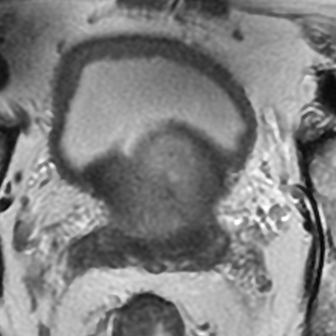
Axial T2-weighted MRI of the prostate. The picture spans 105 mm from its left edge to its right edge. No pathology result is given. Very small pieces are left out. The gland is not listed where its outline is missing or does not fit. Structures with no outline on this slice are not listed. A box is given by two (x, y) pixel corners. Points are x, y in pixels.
This slice is at the base. Prostate gland: box (99, 132)-(220, 244). Position of the central gland: (167, 189). No lesion is outlined on this slice.